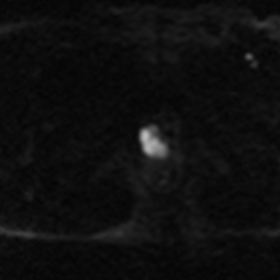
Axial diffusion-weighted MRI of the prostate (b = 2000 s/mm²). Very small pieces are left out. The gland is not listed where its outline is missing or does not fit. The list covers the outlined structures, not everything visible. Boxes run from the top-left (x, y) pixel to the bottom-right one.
The prostate gland is at box (135, 106) to (184, 167). The lesion (right side of the gland, crossing the midline): box (139, 122) to (170, 162). It occupies about 35% of the gland on this slice. It is markedly hyperintense to the adjacent prostate tissue.